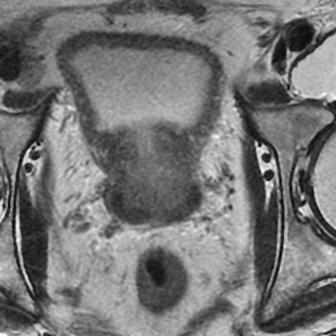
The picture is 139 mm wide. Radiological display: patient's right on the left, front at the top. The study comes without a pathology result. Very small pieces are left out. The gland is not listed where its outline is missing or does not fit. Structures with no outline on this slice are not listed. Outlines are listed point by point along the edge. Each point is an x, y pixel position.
T2-weighted prostate MRI, transverse slice. The prostate is at outline (141, 123) (189, 129) (207, 154) (207, 200) (172, 224) (128, 226) (101, 199) (111, 141). This slice has no outlined lesion.